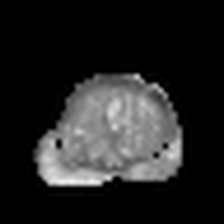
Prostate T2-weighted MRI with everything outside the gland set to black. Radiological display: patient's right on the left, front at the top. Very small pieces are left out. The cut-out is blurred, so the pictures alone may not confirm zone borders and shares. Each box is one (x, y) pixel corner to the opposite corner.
Picture 1. The central gland is at box (56, 74) to (177, 167).
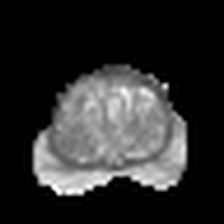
Picture 2. Central gland: box (52, 65) to (177, 167).
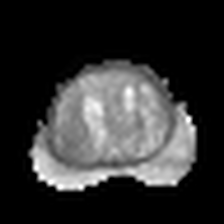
Picture 3. Central gland: box (47, 60) to (177, 167).
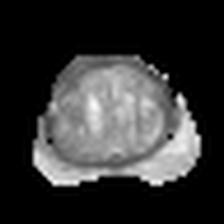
Picture 4. Position of the central gland: box (47, 55) to (177, 162).
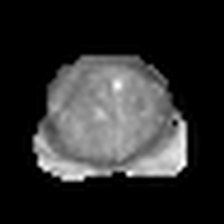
Picture 5. The central gland is at box (47, 55) to (177, 167).
{"central gland": "about 70% of the outlined gland"}